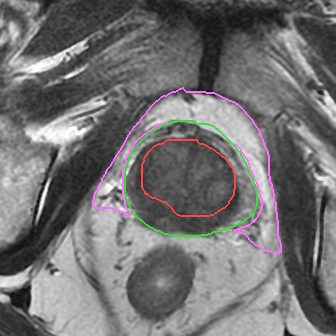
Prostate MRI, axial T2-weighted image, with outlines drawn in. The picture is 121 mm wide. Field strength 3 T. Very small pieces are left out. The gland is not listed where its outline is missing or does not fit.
Outlines: Outlined in red: the central gland. Magenta: the periprostatic adipose tissue. Outlined in green: the prostate.
This slice is at the mid-gland. The central gland makes up about 50% of the gland's cross-section.